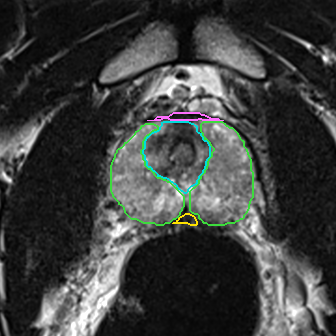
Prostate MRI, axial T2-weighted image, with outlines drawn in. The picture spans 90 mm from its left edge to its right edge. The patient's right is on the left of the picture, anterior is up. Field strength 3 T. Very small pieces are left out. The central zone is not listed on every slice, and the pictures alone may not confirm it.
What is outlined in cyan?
The transition zone (TZ).
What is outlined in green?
The peripheral zone (PZ).
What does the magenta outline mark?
The anterior fibromuscular stroma.
On this slice the prostate is 38 mm wide and 30 mm front to back. About 25% of the gland's area here is transition zone. The peripheral zone is hyperintense to the transition zone.